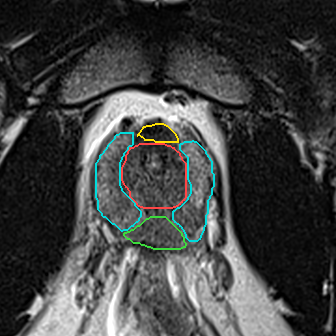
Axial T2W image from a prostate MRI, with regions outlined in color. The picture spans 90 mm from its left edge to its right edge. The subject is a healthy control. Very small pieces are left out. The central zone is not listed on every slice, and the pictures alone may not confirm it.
{"yellow": "anterior fibromuscular stroma", "green": "central zone (CZ)", "cyan": "peripheral zone (PZ)", "red": "transition zone (TZ)"}